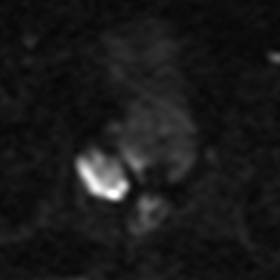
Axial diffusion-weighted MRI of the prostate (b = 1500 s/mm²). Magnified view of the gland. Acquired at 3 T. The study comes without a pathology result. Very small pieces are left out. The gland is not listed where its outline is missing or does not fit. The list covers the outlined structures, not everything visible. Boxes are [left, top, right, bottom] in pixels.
{"prostate gland": "box [71, 88, 196, 206]", "lesion": "right posterior gland; box [81, 152, 142, 199]; markedly hyperintense to the adjacent tissue"}